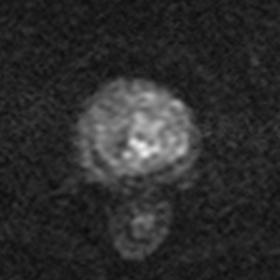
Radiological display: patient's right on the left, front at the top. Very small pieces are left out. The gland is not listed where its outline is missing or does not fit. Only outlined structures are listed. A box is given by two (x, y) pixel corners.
Findings: DWI of the prostate at b = 1500 s/mm², axial slice. The prostate is at box (74, 72)-(206, 197). The lesion (anterior gland on both sides of the midline): box (76, 82)-(194, 142). It takes up about 40% of the gland's cross-section.